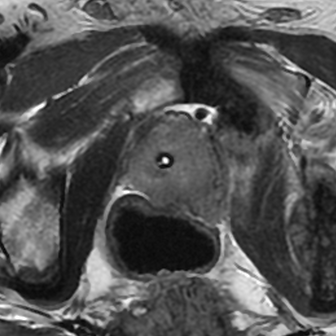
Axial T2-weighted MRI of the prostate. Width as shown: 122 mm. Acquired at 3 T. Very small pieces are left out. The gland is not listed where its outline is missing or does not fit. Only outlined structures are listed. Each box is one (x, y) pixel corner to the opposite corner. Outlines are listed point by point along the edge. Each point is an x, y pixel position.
This slice is at the mid-gland. Position of the prostate gland: box (121, 116) to (228, 220). Periprostatic adipose tissue: outline 170,104 215,105 217,110 214,114 216,122 213,125 207,125 197,121 189,114 165,112 163,108. It lies anterior to the gland. The lesion is in the left side of the gland, at box (153, 121) to (223, 215). It measures 36 x 25 mm. It takes up about 50% of the gland's cross-section. On this slice the prostate is 39 mm wide and 38 mm front to back.